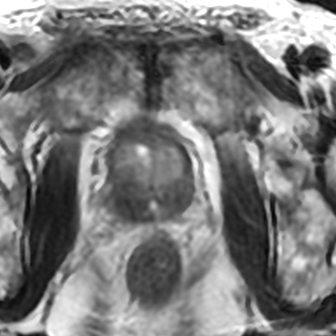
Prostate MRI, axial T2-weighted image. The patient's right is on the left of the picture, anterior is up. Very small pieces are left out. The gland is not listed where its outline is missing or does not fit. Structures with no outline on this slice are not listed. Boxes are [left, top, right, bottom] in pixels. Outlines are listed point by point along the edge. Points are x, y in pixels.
- The slice passes through the prostate at the mid-gland.
- Position of the prostate: box [102, 123, 212, 238].
- Position of the periprostatic fat: outline 119,96 140,102 176,103 202,116 212,126 224,173 224,222 220,224 216,219 207,171 191,146 169,126 130,124 112,137 100,168 98,188 105,219 104,239 69,266 67,254 76,218 77,154 81,135 95,112 105,102. It lies anterior to and on both sides of the gland. Its area is about 0.8 times that of the gland on this slice.
- The lesion (posterior gland on both sides of the midline): box [114, 175, 200, 228]. It occupies about 35% of the gland on this slice. It is hypointense to the adjacent prostate tissue.